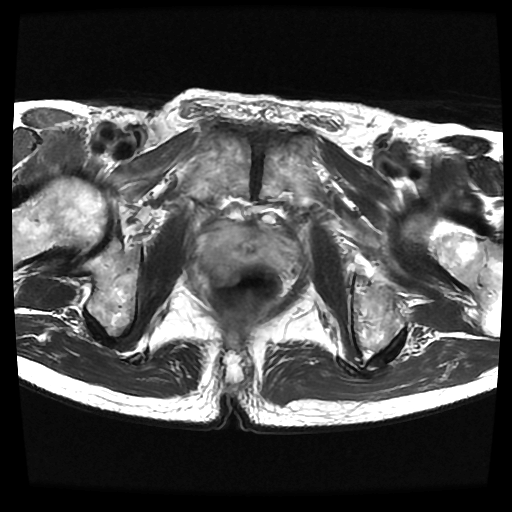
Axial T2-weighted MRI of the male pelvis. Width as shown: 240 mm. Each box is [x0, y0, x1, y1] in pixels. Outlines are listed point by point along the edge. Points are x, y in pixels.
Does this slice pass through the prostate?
Yes.
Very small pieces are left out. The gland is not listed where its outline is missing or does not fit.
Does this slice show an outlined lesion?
Yes, one.
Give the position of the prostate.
(229, 252).
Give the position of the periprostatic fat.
(232, 204).
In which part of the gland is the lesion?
In the right side of the gland.
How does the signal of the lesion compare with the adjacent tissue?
Mildly hypointense.
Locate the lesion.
(225, 272).